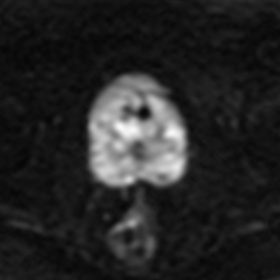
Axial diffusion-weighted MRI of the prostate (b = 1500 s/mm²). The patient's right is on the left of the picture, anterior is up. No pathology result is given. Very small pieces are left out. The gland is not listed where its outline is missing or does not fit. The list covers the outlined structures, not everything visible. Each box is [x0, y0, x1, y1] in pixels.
Position of the prostate: box [82, 71, 191, 194]. The lesion (posterior gland on both sides of the midline): box [91, 114, 185, 188]. It takes up about 35% of the gland's cross-section.